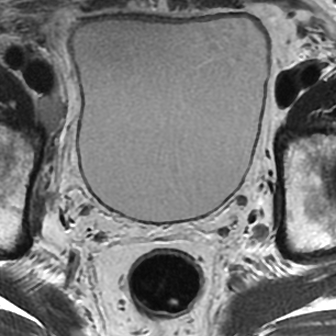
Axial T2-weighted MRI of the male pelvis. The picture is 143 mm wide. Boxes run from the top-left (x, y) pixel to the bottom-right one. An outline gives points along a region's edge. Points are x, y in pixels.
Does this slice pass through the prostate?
No. The slice is superior to the prostate base.